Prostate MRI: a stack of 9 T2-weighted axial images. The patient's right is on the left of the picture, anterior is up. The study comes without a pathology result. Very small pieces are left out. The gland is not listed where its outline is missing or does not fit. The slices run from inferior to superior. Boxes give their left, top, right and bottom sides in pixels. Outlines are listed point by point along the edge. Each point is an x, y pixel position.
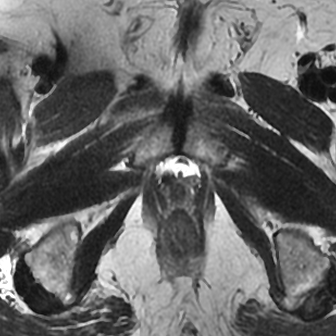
Picture 1, apex. Periprostatic adipose tissue: box left=154, top=149, right=202, bottom=175. The lesion lies in the anterior gland on both sides of the midline: box left=161, top=173, right=200, bottom=188.
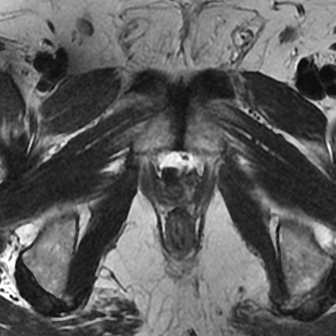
Picture 2, apex. The periprostatic adipose tissue is at box left=148, top=144, right=210, bottom=171. The lesion (gland on both sides of the midline, in 2 parts on this slice): box left=160, top=168, right=180, bottom=188; box left=182, top=172, right=201, bottom=202.
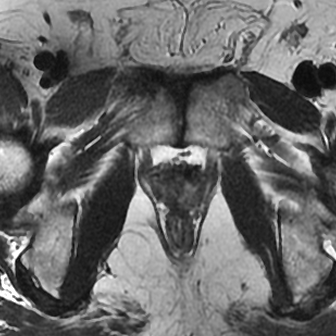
Picture 3, apex. Periprostatic adipose tissue: outline (144, 139) (179, 145) (189, 142) (208, 144) (221, 154) (222, 169) (216, 173) (194, 161) (159, 161) (149, 167) (144, 185) (132, 165) (132, 153) (136, 145). The lesion (left side of the gland, crossing the midline): box left=163, top=164, right=204, bottom=210.
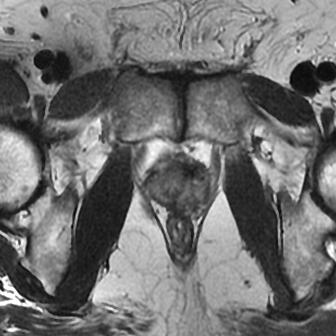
Picture 4, mid-gland. Position of the periprostatic adipose tissue: outline (191, 133) (213, 135) (224, 144) (227, 162) (222, 171) (207, 159) (172, 151) (156, 159) (136, 185) (130, 168) (130, 148) (134, 142) (145, 135) (169, 134) (183, 139). The lesion lies in the left side of the gland, crossing the midline: box left=159, top=154, right=212, bottom=213.
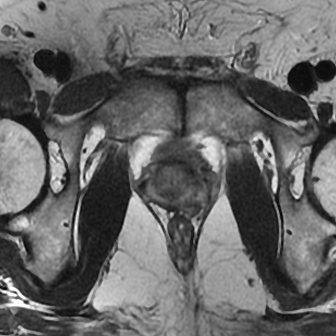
Picture 5, mid-gland. The periprostatic adipose tissue is at outline (161, 126) (179, 127) (194, 131) (211, 131) (226, 136) (232, 145) (232, 160) (226, 176) (222, 175) (216, 159) (201, 146) (192, 144) (182, 137) (167, 137) (161, 139) (153, 146) (150, 151) (149, 159) (139, 168) (137, 176) (133, 179) (129, 161) (129, 148) (133, 138) (146, 130). The lesion (left anterior gland, crossing the midline): outline (173, 144) (197, 150) (207, 158) (217, 173) (217, 184) (210, 193) (184, 168) (155, 158) (155, 151) (160, 146).
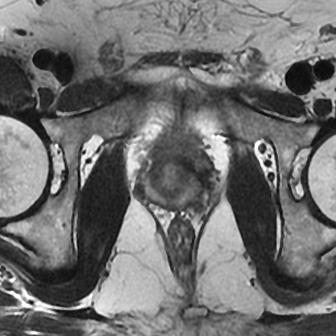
Picture 6, mid-gland. The periprostatic adipose tissue is at outline (157, 100) (169, 100) (184, 110) (210, 107) (222, 116) (232, 141) (231, 169) (226, 181) (207, 141) (200, 134) (183, 126) (166, 126) (151, 139) (127, 184) (126, 152) (130, 137) (147, 107). The lesion lies in the gland on both sides of the midline: box left=147, top=132, right=219, bottom=194.
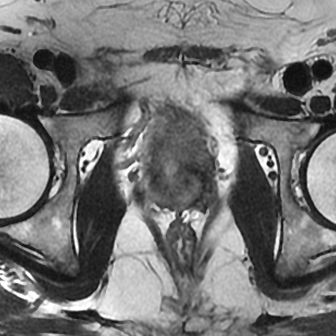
Picture 7, base. Position of the periprostatic adipose tissue: outline (145, 96) (203, 99) (234, 109) (241, 129) (242, 159) (234, 188) (227, 197) (223, 159) (213, 147) (210, 128) (190, 112) (164, 111) (151, 126) (138, 153) (138, 175) (134, 188) (128, 200) (121, 200) (117, 186) (117, 160) (122, 121) (127, 105) (132, 100). The lesion (left side of the gland, crossing the midline, in 2 parts on this slice): box left=154, top=113, right=204, bottom=147; box left=181, top=146, right=219, bottom=210.
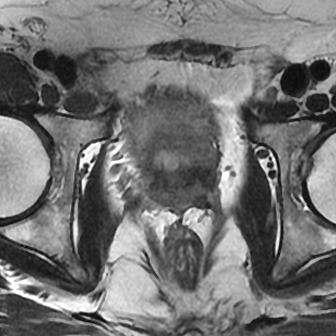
Picture 8. The lesion is in the prostate region, across the midline, at box left=150, top=165, right=221, bottom=210.
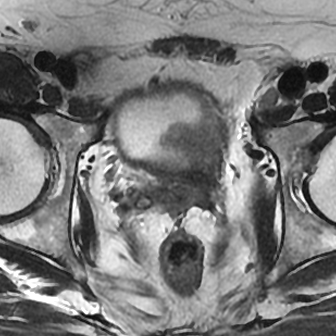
Picture 9. The lesion is in the prostate region, across the midline, at box left=131, top=172, right=217, bottom=217.
The prostate has its largest area on picture 7. The lesion: gland on both sides of the midline, outlined on pictures 1 to 9.